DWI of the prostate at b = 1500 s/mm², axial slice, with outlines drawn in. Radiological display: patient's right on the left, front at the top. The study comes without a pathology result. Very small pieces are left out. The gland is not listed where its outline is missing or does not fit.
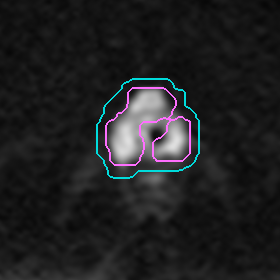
- Outlined in cyan: the prostate.
- Outlined in magenta: a lesion in the gland on both sides of the midline.